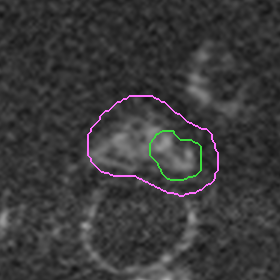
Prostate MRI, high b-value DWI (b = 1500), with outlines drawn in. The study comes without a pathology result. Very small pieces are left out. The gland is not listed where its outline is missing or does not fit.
Outlines: The magenta line outlines the prostate. Outlined in green: a lesion in the left side of the gland.
Relative to the tissue around it, the lesion is hyperintense.